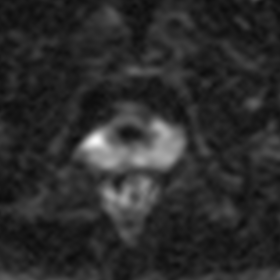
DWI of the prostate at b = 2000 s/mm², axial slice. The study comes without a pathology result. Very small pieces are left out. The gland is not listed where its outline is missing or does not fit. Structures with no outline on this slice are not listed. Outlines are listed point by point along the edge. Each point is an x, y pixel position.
Prostate gland: outline 117,94 167,94 187,110 191,145 180,165 161,180 95,180 62,158 62,127 84,112 88,102. The lesion (right side of the gland): outline 86,118 112,126 111,156 87,160 72,151 72,127. It is markedly hyperintense to the adjacent prostate tissue.